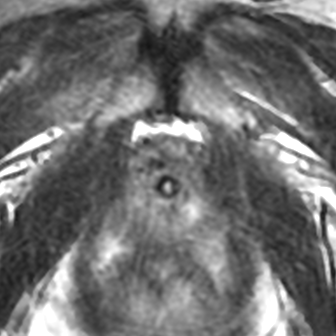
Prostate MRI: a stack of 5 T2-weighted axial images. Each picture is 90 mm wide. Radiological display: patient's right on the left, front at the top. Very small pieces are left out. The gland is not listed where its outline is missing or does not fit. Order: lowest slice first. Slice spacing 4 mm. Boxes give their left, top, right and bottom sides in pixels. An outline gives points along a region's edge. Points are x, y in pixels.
Picture 1, apex. The periprostatic adipose tissue is at box left=128, top=116, right=208, bottom=144.
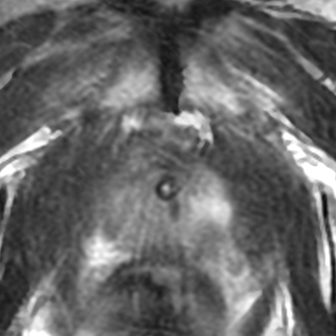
Picture 2, mid-gland. The periprostatic adipose tissue is at box left=112, top=104, right=215, bottom=147. The lesion is in the right side of the gland, at box left=100, top=149, right=152, bottom=244.
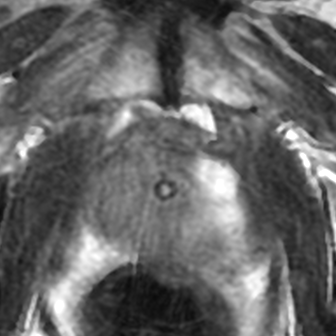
Picture 3, mid-gland. Position of the periprostatic adipose tissue: outline (133, 102) (171, 105) (210, 102) (220, 114) (222, 133) (210, 133) (183, 119) (158, 118) (133, 128) (109, 145) (100, 145) (98, 132) (105, 116) (118, 105). The lesion (right side of the gland): box left=94, top=149, right=150, bottom=240.
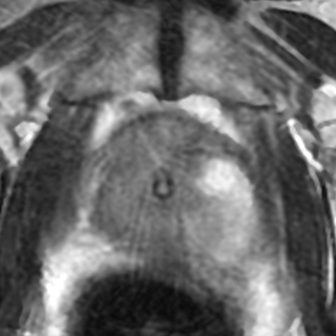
Picture 4, mid-gland. The periprostatic adipose tissue is at outline (198, 91) (218, 100) (245, 125) (254, 141) (251, 149) (242, 149) (208, 126) (166, 114) (134, 116) (103, 142) (87, 143) (87, 127) (96, 111) (121, 95) (171, 93) (182, 97). The lesion (right side of the gland): box left=91, top=156, right=149, bottom=242.
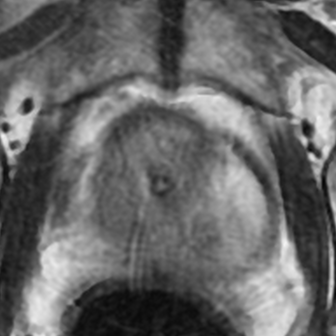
Picture 5. Position of the periprostatic adipose tissue: outline (153, 76) (171, 83) (197, 79) (245, 95) (264, 120) (281, 173) (268, 170) (253, 143) (235, 128) (166, 105) (132, 105) (108, 125) (98, 166) (80, 203) (70, 186) (70, 120) (75, 109) (96, 90). The lesion lies in the right side of the gland: box left=94, top=170, right=140, bottom=237.
- Largest cross-section on picture 5: 53 x 49 mm (transverse x anteroposterior).
- The lesion is in the right side of the gland, on pictures 2 to 5, about 3.7 mL.
- The outlined periprostatic adipose tissue has a volume of about 5.8 mL, 0.2 times that of the gland.